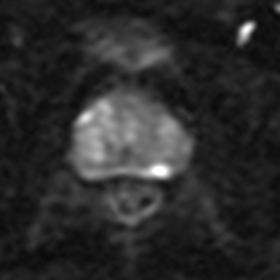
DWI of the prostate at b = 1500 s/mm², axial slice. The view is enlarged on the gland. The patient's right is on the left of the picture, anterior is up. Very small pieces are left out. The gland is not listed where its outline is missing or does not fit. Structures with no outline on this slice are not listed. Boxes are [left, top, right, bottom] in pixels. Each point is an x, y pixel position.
Findings: Position of the prostate gland: box [65, 79, 191, 184]. The lesion (right side of the gland): (96, 122). It is hyperintense to the adjacent prostate tissue.